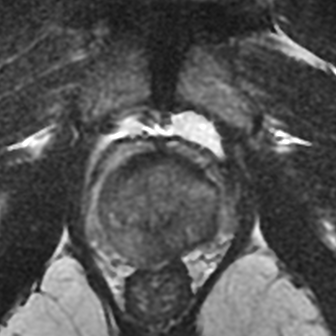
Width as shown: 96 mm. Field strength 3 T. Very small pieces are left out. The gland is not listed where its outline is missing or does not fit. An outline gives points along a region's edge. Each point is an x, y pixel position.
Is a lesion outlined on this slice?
Yes, one.
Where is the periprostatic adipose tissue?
Outline (141, 107) (161, 112) (192, 110) (211, 118) (227, 140) (225, 165) (218, 165) (202, 149) (185, 138) (124, 136) (114, 141) (101, 155) (94, 164) (88, 183) (82, 187) (81, 156) (91, 137) (109, 118) (124, 110).
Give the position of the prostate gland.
Outline (131, 138) (185, 143) (231, 182) (241, 214) (231, 255) (139, 273) (105, 263) (85, 199) (103, 156).
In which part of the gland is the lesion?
In the left side of the gland, crossing the midline.
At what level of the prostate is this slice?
Mid-gland.
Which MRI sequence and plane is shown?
T2-weighted prostate MRI, transverse slice.
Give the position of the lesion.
Outline (194, 174) (213, 180) (219, 191) (220, 216) (212, 239) (164, 257) (145, 255) (143, 235) (169, 212).